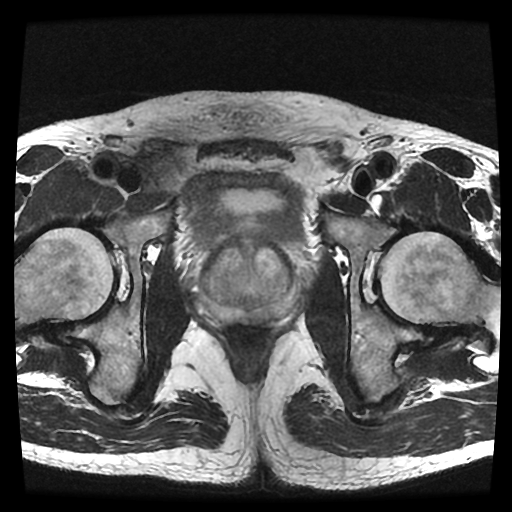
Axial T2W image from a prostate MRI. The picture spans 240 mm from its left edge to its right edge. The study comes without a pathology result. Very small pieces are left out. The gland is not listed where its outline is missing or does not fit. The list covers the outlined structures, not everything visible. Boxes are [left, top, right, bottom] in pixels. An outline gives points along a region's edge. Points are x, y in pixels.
Position of the prostate: box [193, 232, 299, 324]. The central gland is at box [200, 235, 293, 308]. Periprostatic adipose tissue, in 2 parts: outline 177,214 182,214 186,219 196,240 196,256 191,265 187,282 188,308 185,308 182,302 177,281 177,240 175,234 175,218; outline 310,201 317,203 321,212 326,235 326,252 315,287 310,293 304,294 297,247 305,233 307,205. It lies on both sides of the gland. Fat-to-gland area ratio on this slice: about 0.4. This slice has no outlined lesion. The gland measures 50 mm transverse by 43 mm anteroposterior on this slice. About 70% of the gland's area here is central gland.